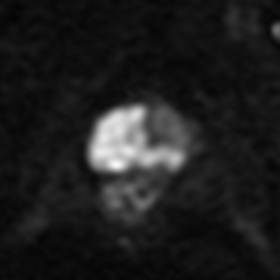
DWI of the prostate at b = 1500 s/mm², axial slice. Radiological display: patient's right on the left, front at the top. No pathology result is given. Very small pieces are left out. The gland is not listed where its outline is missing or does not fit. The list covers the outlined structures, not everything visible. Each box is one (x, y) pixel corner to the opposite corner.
Findings: The prostate is at box (77, 87) to (202, 192). The lesion (gland on both sides of the midline): box (89, 106) to (182, 173). It occupies about 45% of the gland on this slice. Relative to the tissue around it, it is markedly hyperintense.